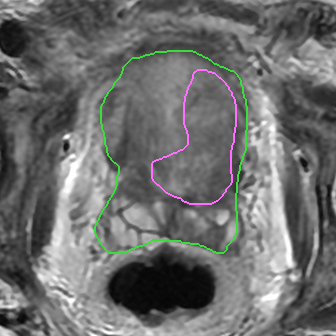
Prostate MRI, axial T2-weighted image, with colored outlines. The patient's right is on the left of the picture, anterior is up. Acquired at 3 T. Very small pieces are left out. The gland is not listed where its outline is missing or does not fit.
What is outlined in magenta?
A lesion in the left side of the gland.
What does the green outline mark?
The prostate.